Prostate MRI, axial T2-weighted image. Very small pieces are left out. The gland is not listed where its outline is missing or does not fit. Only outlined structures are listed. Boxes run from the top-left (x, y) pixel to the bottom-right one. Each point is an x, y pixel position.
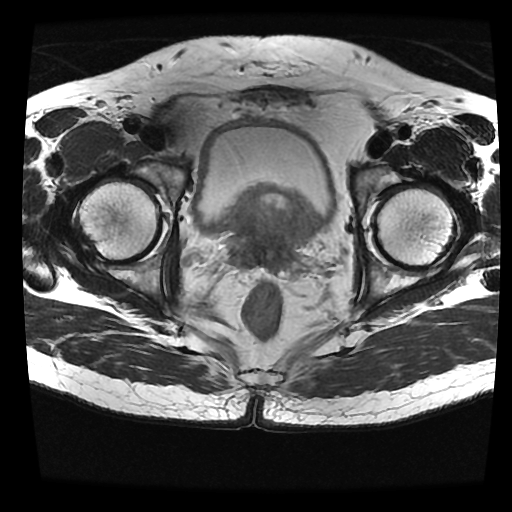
Findings: The slice passes through the prostate at the base. The prostate is at box (224, 192) to (313, 275). The lesion lies in the right posterior gland: (254, 255).